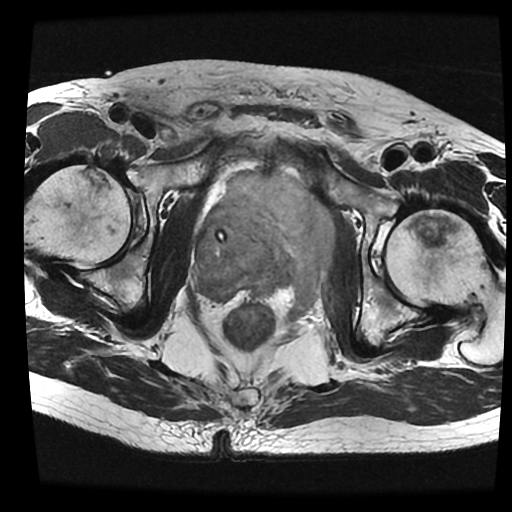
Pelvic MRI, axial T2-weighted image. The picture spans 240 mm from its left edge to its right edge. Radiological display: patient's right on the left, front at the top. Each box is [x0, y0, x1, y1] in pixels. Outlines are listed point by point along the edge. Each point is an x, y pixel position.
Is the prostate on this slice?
Yes.
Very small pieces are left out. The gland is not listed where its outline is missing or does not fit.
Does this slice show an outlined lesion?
Yes, one.
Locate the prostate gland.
Outline 258,161 297,171 337,212 336,269 319,307 298,324 283,319 286,296 263,304 241,300 216,310 190,289 189,267 206,213 224,192 229,176 239,166.
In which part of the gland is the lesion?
In the left side of the gland, crossing the midline.
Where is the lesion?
Outline 249,168 291,174 332,218 335,251 328,273 314,305 297,319 287,316 290,288 260,299 248,298 248,290 224,304 210,302 195,290 203,274 235,280 269,271 283,253 286,240 275,219 229,196 231,178.
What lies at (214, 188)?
The periprostatic fat.